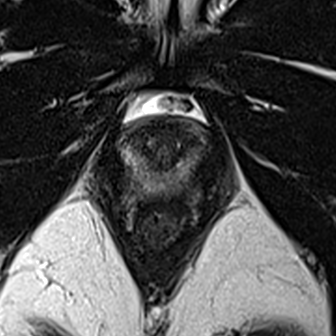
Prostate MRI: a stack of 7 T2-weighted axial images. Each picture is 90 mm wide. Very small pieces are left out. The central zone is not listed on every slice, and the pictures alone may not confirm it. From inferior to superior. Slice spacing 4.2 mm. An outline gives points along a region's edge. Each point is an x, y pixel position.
Picture 1. The peripheral zone (PZ) is at outline 121,143 137,143 158,165 174,165 196,146 203,147 203,161 193,180 165,195 153,195 145,193 130,176 119,152.
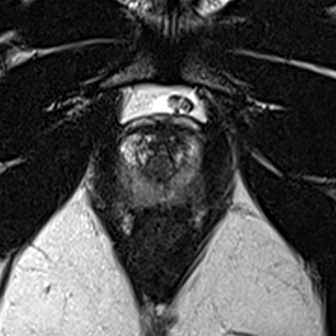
Picture 2. Peripheral zone (PZ): outline 134,132 141,134 138,168 152,180 168,180 182,170 188,160 188,136 203,147 201,180 186,204 140,208 125,197 119,182 119,149.
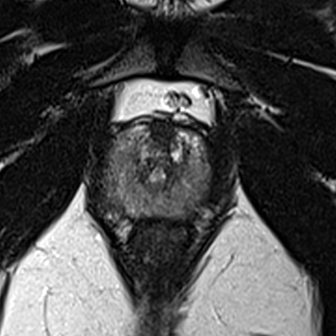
Picture 3. Position of the peripheral zone (PZ): outline 143,126 147,138 136,151 136,171 140,181 152,189 170,189 193,168 192,147 179,130 192,132 210,152 205,196 182,221 128,215 106,195 102,181 106,149 121,130.
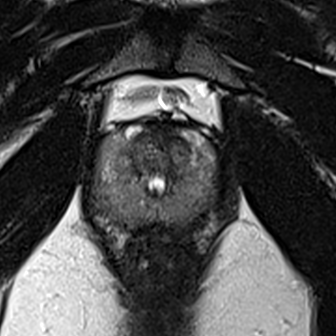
Picture 4. Peripheral zone (PZ): outline 139,126 130,165 143,192 159,200 177,195 192,178 192,152 179,130 193,130 210,145 218,160 218,187 200,214 172,225 169,211 156,206 141,227 130,229 98,209 91,197 95,156 110,135.
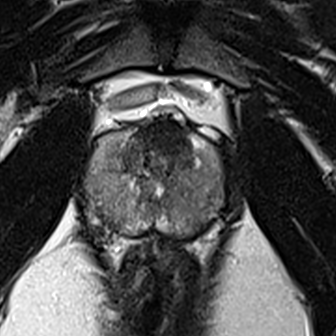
Picture 5. Peripheral zone (PZ): outline 127,130 134,137 124,161 145,184 181,176 190,167 190,136 201,139 223,167 220,213 192,234 158,202 138,205 122,223 108,219 89,189 91,156 103,137.
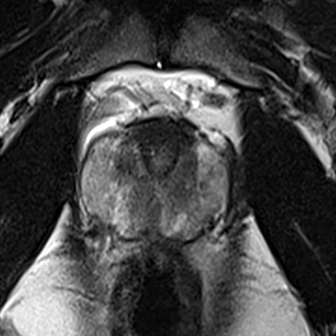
Picture 6. Peripheral zone (PZ): right part outline 103,137 119,138 119,166 137,179 130,191 130,206 134,214 150,221 138,230 109,226 82,202 78,175 83,156; left part outline 208,141 218,149 227,167 227,202 205,232 175,238 156,228 154,223 170,221 195,209 205,151 201,143.
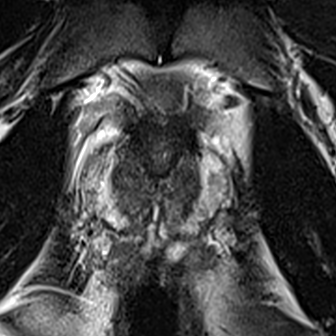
Picture 7. The peripheral zone (PZ) lies on both sides: on the right at outline 102,149 113,150 119,156 113,195 126,216 126,227 121,229 92,210 82,193 82,174 89,160; on the left at outline 207,148 217,152 226,162 230,193 201,233 183,233 181,224 200,199 200,182 194,162.
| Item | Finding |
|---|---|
| Gland | 40 x 31 mm (transverse x anteroposterior) on picture 6 |
| Transition zone | about 25% of the outlined gland |